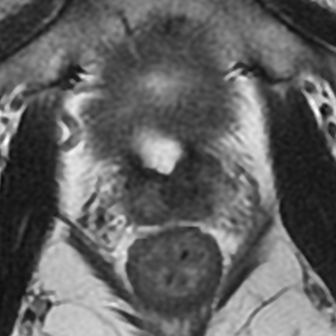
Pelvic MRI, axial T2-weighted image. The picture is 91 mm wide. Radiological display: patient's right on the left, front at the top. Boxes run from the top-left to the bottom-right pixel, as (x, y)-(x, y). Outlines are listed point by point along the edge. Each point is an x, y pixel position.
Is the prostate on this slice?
Yes.
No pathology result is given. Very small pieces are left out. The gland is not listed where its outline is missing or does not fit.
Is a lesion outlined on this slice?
Yes, one.
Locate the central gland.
Box (120, 147)-(230, 230).
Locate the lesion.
Box (156, 153)-(205, 209).
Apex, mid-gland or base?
Base.
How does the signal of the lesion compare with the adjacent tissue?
Hypointense.
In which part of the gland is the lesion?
In the central gland on both sides of the midline.
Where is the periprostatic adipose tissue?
Box (58, 77)-(118, 247); outline (243, 65) (250, 66) (254, 71) (260, 93) (265, 129) (272, 150) (273, 170) (282, 204) (280, 218) (270, 218) (264, 212) (256, 197) (251, 176) (241, 161) (227, 150) (227, 141) (237, 129) (230, 85) (234, 74) (244, 69).